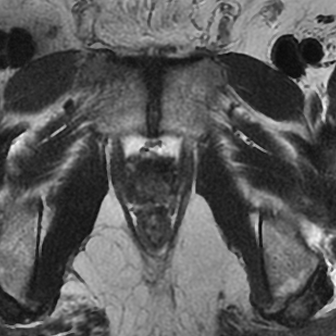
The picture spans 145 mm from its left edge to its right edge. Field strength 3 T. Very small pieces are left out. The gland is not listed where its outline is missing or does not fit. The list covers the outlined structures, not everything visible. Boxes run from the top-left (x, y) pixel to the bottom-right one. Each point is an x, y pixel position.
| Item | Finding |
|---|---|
| Study | T2-weighted prostate MRI, transverse slice |
| Level | apex |
| Prostate gland | box (122, 151) to (186, 209) |
| Periprostatic fat | (176, 143); anterior to the gland |
| Lesion | left anterior gland, crossing the midline; box (135, 158) to (181, 193); 21 x 13 mm; about 35% of the gland's cross-section; hypointense to the adjacent tissue |